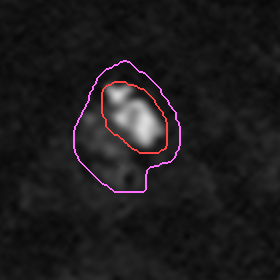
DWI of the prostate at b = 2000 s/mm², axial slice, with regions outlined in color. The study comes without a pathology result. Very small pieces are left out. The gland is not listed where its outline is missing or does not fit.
The magenta line outlines the prostate gland. Red: a lesion in the gland on both sides of the midline.
Relative to the tissue around it, the lesion is markedly hyperintense.